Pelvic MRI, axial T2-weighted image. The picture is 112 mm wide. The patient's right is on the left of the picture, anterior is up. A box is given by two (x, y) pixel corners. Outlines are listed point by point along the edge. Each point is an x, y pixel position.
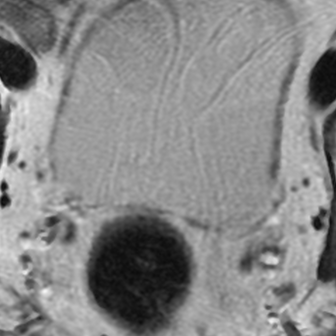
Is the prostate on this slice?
This slice does not pass through the prostate. The slice lies above the base of the gland.